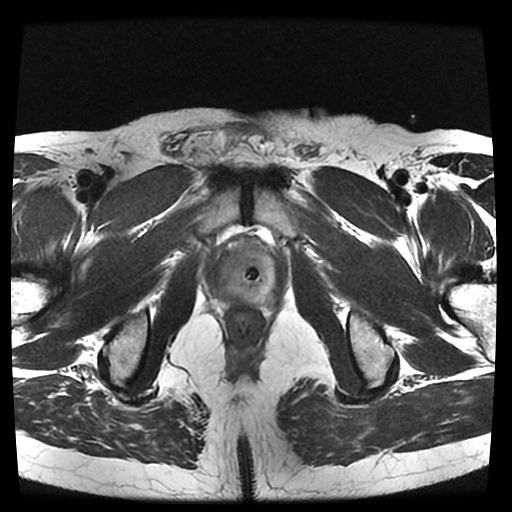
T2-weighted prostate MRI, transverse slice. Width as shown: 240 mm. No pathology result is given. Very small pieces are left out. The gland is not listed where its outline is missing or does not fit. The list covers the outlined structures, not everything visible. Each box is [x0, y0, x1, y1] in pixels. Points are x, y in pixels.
- Prostate: box [205, 234, 284, 308].
- Position of the central gland: (253, 273).
- Periprostatic fat: (264, 230). It is outlined anterior to the prostate.
- The lesion is in the right side of the gland, at (226, 267). It measures 19 x 10 mm.